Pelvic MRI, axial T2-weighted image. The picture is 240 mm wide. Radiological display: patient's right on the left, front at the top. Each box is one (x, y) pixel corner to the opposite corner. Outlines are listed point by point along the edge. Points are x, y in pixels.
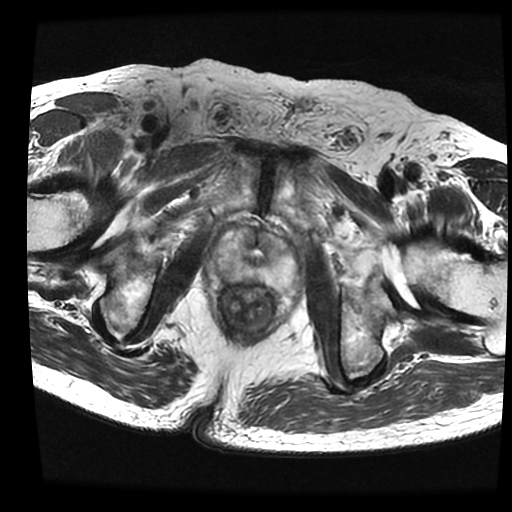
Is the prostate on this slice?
Yes.
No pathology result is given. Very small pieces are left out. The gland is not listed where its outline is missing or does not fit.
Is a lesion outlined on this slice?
Yes, one.
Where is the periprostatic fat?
Outline 237,207 246,207 266,213 282,214 292,221 294,232 273,222 259,221 251,217 228,219 228,213.
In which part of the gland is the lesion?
In the left anterior central gland, crossing the midline.
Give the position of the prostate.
Outline 238,217 274,222 294,237 304,267 296,297 284,298 257,286 220,291 208,283 203,269 207,241 221,225.
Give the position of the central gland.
Outline 251,223 279,234 283,254 278,266 250,271 237,262 237,235.
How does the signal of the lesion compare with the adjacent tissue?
Hypointense.
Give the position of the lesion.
Outline 252,229 262,229 267,234 269,239 268,249 258,250 245,245 245,236.